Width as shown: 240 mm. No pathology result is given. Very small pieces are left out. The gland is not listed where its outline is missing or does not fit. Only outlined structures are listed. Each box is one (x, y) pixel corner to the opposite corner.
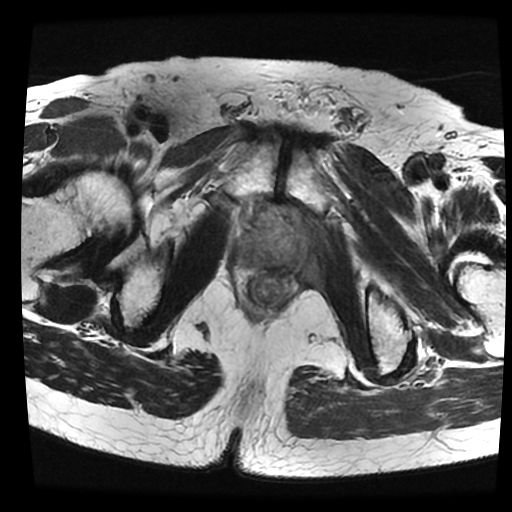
T2-weighted prostate MRI, transverse slice. Prostate gland: box (229, 201) to (330, 292). The lesion is in the left side of the gland, at box (286, 208) to (326, 287). It measures 40 x 18 mm. It occupies about 30% of the gland on this slice. It is mildly hypointense to the adjacent prostate tissue. On this slice the prostate is 47 mm wide and 43 mm front to back.